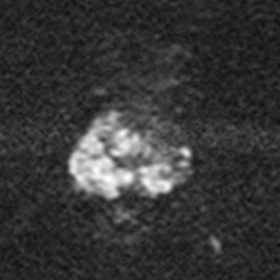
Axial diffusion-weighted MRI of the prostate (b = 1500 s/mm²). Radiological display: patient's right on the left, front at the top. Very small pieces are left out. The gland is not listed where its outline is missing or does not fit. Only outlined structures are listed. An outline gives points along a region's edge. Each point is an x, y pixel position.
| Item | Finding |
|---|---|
| Prostate | outline 139,101 149,101 169,110 187,126 200,152 200,170 196,178 171,201 81,201 67,187 63,174 63,161 74,135 87,115 100,104 |
| Lesion | right side of the gland; outline 103,110 122,110 132,122 131,127 117,126 105,136 107,153 136,171 136,187 124,199 79,192 69,179 72,154 87,124; about 35% of the gland's cross-section; hyperintense to the adjacent tissue |